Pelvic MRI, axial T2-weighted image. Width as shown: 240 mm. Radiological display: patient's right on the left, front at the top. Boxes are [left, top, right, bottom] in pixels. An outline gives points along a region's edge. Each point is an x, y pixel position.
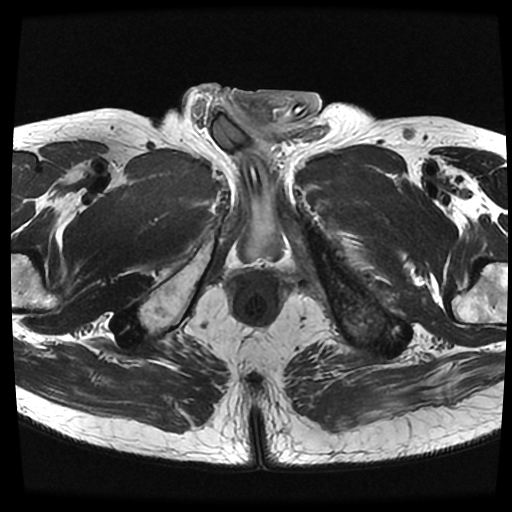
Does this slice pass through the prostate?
This slice does not pass through the prostate. The slice lies below the apex of the gland.